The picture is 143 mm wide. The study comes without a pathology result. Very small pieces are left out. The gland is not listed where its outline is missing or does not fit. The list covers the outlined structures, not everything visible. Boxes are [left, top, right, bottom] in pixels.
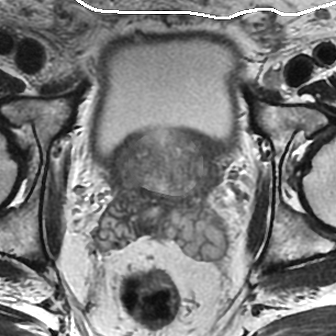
Findings: Axial T2W image from a prostate MRI. The slice passes through the prostate at the base. Position of the prostate gland: box [127, 133, 204, 197]. No lesion is outlined on this slice.